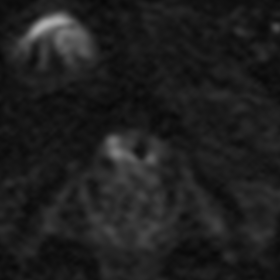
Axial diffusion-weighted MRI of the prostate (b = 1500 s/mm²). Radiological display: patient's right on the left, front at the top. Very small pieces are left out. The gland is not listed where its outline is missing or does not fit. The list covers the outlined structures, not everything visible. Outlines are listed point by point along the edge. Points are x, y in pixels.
{"prostate gland": "outline (112, 128) (144, 128) (163, 140) (170, 175) (154, 191) (126, 191) (100, 175) (96, 140)", "lesion": "none outlined"}